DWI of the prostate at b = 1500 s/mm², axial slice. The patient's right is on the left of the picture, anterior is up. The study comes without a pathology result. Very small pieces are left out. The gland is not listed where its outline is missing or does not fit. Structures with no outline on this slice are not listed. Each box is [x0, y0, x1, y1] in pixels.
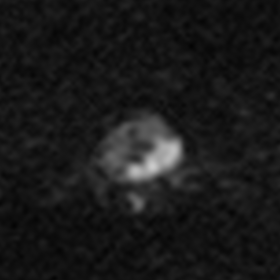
Findings: Position of the prostate gland: box [86, 107, 197, 192]. The lesion lies in the left side of the gland, crossing the midline: box [119, 137, 186, 181]. It occupies about 30% of the gland on this slice. It is markedly hyperintense to the adjacent prostate tissue.